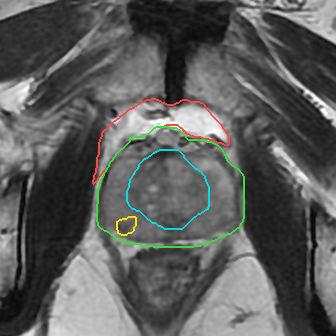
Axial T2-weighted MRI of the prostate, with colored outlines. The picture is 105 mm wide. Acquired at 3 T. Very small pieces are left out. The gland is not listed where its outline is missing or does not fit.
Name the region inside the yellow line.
A lesion in the right posterior peripheral zone.
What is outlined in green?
The prostate gland.
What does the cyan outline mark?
The central gland.
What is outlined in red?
The periprostatic adipose tissue.
The slice passes through the prostate at the mid-gland. About 35% of the gland's area here is central gland.